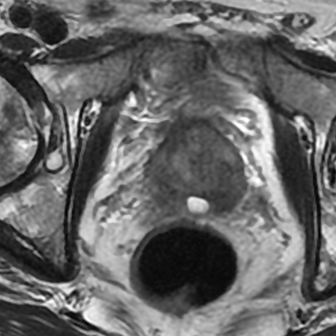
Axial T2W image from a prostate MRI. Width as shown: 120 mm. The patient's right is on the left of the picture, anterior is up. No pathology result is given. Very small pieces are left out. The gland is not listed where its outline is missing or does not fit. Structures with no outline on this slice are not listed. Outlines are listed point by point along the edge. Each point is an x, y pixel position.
Position of the prostate gland: outline 176,113 209,118 243,152 252,196 240,212 220,220 171,217 147,199 142,161. Position of the periprostatic fat: outline 210,73 237,75 267,98 273,113 277,164 292,219 271,219 251,207 250,168 222,130 193,113 175,112 155,128 144,145 140,202 118,213 106,225 97,248 90,250 78,232 81,203 101,167 126,96 139,86 165,88. It lies anterior to and on both sides of the gland. The lesion is in the left side of the gland, in 2 parts on this slice, not all on that side, at outline 179,115 187,121 189,146 164,158 164,134; outline 222,164 245,170 246,191 234,207 225,212 214,212 206,189 218,180. It is mildly hypointense to the adjacent prostate tissue. On this slice the prostate is 38 mm wide and 38 mm front to back.